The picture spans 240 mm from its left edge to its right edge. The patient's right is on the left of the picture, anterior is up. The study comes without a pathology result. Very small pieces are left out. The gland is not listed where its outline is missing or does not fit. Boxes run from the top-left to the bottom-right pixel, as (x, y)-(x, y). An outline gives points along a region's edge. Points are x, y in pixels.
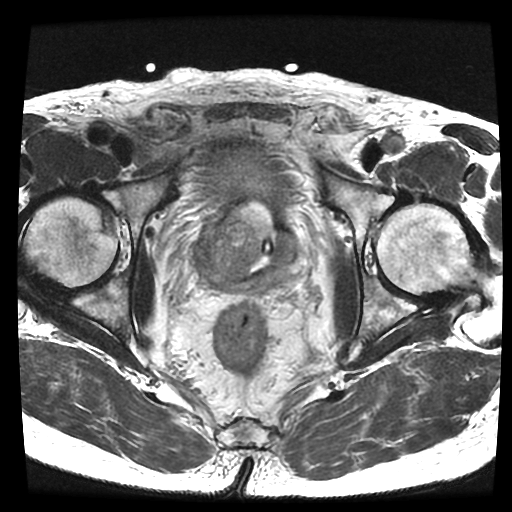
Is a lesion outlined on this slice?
Yes, one.
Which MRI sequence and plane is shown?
T2-weighted prostate MRI, transverse slice.
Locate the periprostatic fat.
Outline (184, 196) (205, 202) (189, 248) (190, 266) (201, 291) (176, 309) (168, 331) (167, 361) (161, 366) (153, 363) (150, 350) (155, 307) (151, 251) (166, 211); box (287, 193)-(340, 345).
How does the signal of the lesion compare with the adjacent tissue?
Mildly hypointense.
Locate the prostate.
Box (194, 198)-(299, 295).
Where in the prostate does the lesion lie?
In the right side of the gland.
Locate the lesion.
Box (195, 214)-(258, 279).